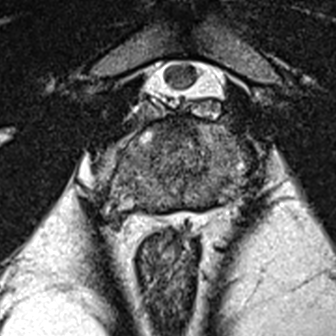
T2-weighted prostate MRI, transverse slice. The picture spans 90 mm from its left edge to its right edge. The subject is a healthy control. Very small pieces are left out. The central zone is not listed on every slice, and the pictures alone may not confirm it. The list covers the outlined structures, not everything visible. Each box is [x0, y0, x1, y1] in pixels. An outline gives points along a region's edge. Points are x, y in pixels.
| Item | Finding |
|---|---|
| Peripheral zone (PZ) | right box [118, 128, 170, 208]; left box [189, 126, 243, 207] |
| Transition zone | box [150, 132, 211, 192] |
| Central zone | outline 174,194 185,194 190,201 196,203 196,208 189,208 184,205 172,205 167,208 158,208 163,203 167,203 |
| Anterior fibromuscular stroma | box [161, 121, 196, 132] |
| Transition zone share | about 35% of the gland's area |